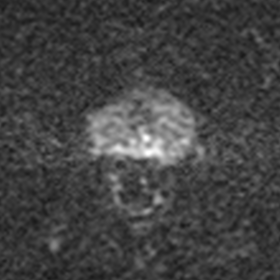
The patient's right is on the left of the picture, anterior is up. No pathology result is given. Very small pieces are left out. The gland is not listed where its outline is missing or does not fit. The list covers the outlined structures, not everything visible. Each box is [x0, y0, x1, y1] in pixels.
DWI of the prostate at b = 1500 s/mm², axial slice. Position of the prostate gland: box [81, 79, 203, 168]. This slice has no outlined lesion.